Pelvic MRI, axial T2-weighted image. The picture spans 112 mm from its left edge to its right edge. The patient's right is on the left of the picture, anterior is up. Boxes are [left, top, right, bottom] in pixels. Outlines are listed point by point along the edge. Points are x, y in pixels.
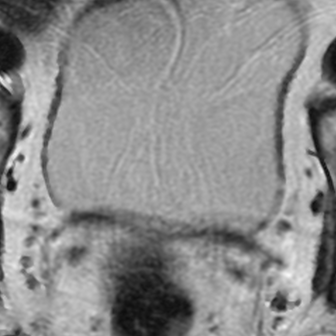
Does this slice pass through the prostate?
This slice does not pass through the prostate. The slice lies above the base of the gland.